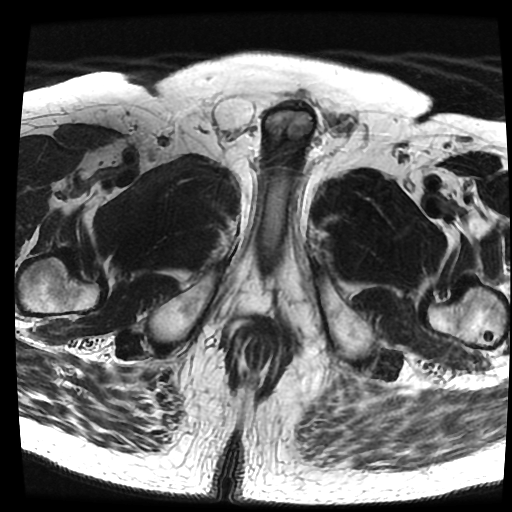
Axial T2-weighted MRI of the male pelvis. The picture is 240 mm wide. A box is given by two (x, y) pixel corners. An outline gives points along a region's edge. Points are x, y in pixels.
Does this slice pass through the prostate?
No. The slice lies below the apex of the gland.